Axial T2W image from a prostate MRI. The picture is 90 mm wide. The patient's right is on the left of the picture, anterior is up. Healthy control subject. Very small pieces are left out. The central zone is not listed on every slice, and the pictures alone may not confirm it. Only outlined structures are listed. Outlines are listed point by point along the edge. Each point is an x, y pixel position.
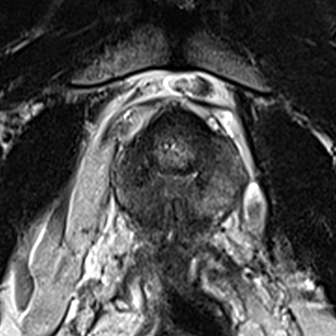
- Peripheral zone (PZ): right part outline 134,142 141,145 148,176 154,186 154,208 145,216 136,216 117,190 119,165; left part outline 227,139 238,149 242,181 225,211 206,218 201,214 199,193 214,165 215,155 210,145.
- Position of the transition zone (TZ): outline 182,132 197,132 204,137 204,161 196,169 165,172 158,165 156,145 163,138.
- Anterior fibromuscular stroma (AFMS): outline 162,115 196,115 200,124 173,124 166,128 155,128 152,119.
- The gland measures 34 mm transverse by 31 mm anteroposterior on this slice.
- About 20% of the gland's area here is transition zone.